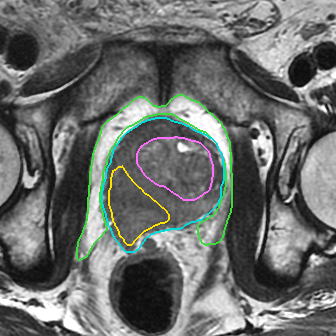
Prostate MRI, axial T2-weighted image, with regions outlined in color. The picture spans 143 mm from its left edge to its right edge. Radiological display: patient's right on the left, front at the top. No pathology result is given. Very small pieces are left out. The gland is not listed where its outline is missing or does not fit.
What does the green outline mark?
The periprostatic adipose tissue.
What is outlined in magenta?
The central gland.
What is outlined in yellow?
A lesion in the right posterior peripheral zone.
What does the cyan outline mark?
The prostate gland.
This slice is at the mid-gland. The gland measures 51 mm transverse by 56 mm anteroposterior on this slice.